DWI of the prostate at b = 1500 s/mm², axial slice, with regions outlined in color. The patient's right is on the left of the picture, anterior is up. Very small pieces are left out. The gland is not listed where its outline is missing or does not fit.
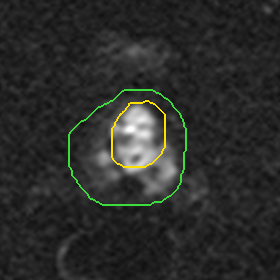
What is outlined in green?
The prostate gland.
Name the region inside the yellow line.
A lesion in the left side of the gland, crossing the midline.
Relative to the tissue around it, the lesion is markedly hyperintense.